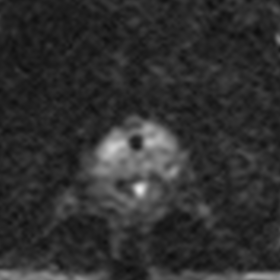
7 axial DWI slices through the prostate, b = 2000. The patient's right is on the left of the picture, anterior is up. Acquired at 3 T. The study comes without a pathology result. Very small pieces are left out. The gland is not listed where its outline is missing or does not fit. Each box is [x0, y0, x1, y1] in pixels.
Picture 1. The prostate gland is at box [79, 104, 196, 193].
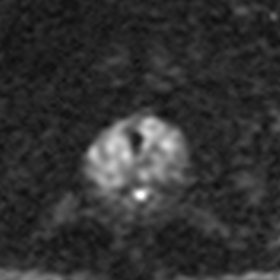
Picture 2. Position of the prostate gland: box [79, 101, 203, 199].
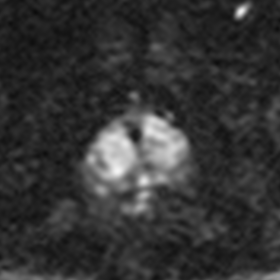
Picture 3. Prostate gland: box [69, 101, 203, 202].
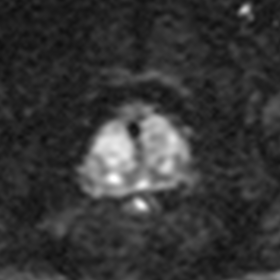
Picture 4. Position of the prostate gland: box [66, 101, 206, 209].
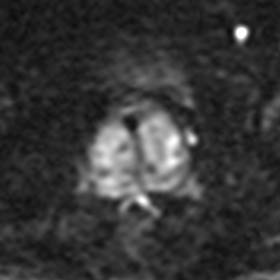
Picture 5. Position of the prostate gland: box [72, 97, 203, 209].
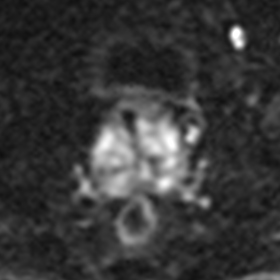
Picture 6. Position of the prostate gland: box [82, 88, 200, 212].
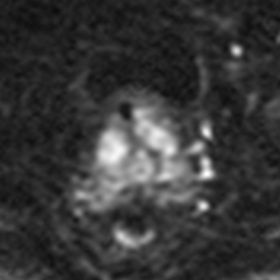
Picture 7. Position of the prostate gland: box [72, 82, 200, 218]. The lesion lies in the right side of the gland: box [91, 117, 136, 174].
- The lesion is in the right side of the gland, on picture 7; hyperintense to the adjacent tissue.